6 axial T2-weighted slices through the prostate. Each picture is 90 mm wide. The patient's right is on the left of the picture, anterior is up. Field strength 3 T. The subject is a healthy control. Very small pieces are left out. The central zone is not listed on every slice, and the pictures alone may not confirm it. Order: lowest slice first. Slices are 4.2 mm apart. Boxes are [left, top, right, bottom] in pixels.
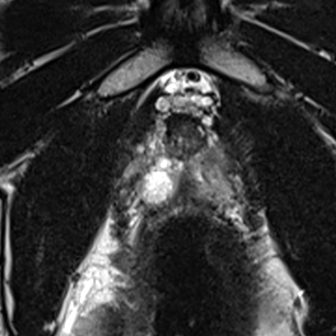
Picture 1. The anterior fibromuscular stroma (AFMS) is at box [167, 114, 194, 121].
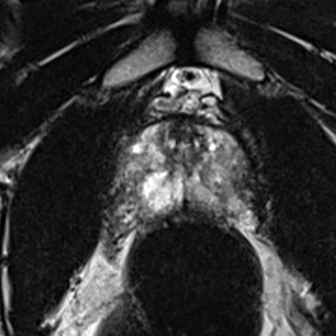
Picture 2. Position of the peripheral zone: box [123, 121, 245, 218].
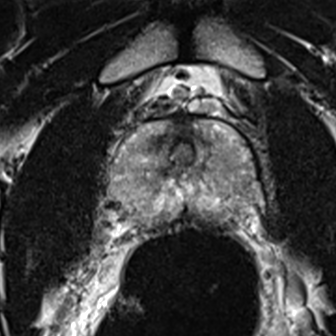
Picture 3. The peripheral zone lies on both sides: on the right at box [110, 123, 185, 226]; on the left at box [189, 121, 254, 226].
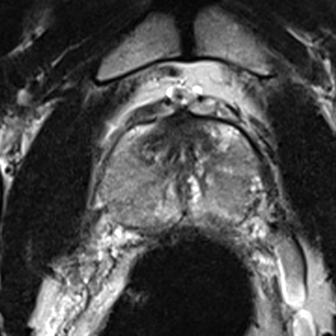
Picture 4. Peripheral zone: right part box [103, 122, 179, 228]; left part box [189, 121, 260, 226].
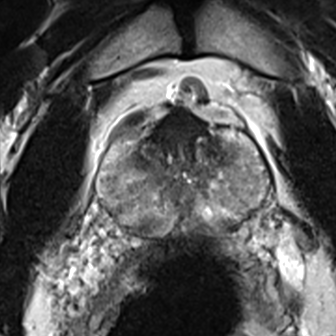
Picture 5. The peripheral zone lies on both sides: on the right at box [95, 128, 178, 237]; on the left at box [187, 131, 269, 233].
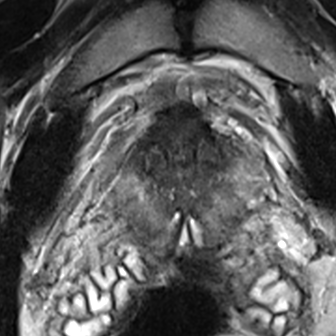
Picture 6. The peripheral zone lies on both sides: on the right at box [112, 166, 170, 243]; on the left at box [202, 110, 267, 241].
At its widest the gland measures about 46 mm transverse by 34 mm anteroposterior. The transition zone accounts for about 25% of the outlined gland volume.